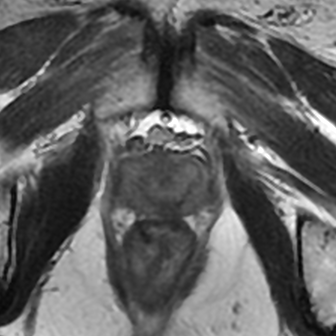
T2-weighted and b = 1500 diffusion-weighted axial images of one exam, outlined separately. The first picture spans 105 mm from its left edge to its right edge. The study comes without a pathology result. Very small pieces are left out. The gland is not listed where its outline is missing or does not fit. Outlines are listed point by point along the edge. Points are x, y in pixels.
T2: lesion at outline 149,195 172,195 181,199 184,210 176,215 160,212 155,205 148,202.
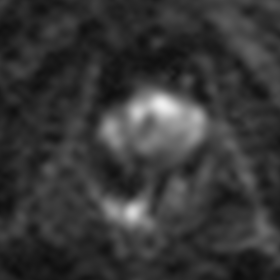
DWI: lesion at outline 145,84 174,88 186,102 185,120 155,128 121,122 114,105.
The lesion outlined on T2 is in the midline posterior peripheral zone and measures 12 x 6 mm. The lesion outlined on DWI is in the anterior gland on both sides of the midline.